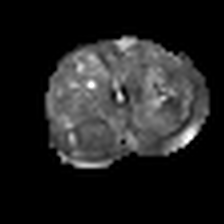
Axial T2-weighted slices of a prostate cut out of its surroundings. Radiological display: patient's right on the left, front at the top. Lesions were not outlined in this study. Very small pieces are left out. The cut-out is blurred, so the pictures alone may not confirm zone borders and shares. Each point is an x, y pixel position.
Picture 1. Peripheral zone (PZ): (167, 142).
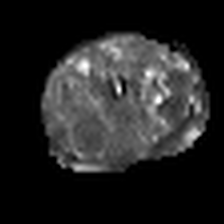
Picture 2. The peripheral zone (PZ) is at (188, 132).
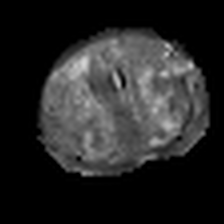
Picture 3. The peripheral zone (PZ) appears in 2 pieces: (70, 163); (195, 129).
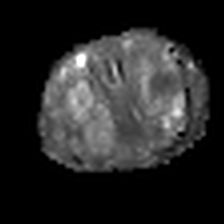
Picture 4. Position of the peripheral zone (PZ): (196, 80).
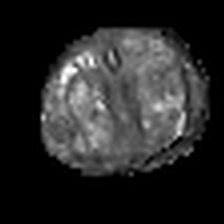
Picture 5. Peripheral zone (PZ): (198, 80).
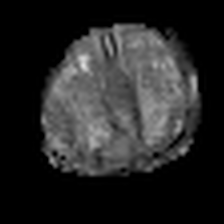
Picture 6. The peripheral zone (PZ) is at (182, 49).
{"central gland": "about 85% of the outlined gland"}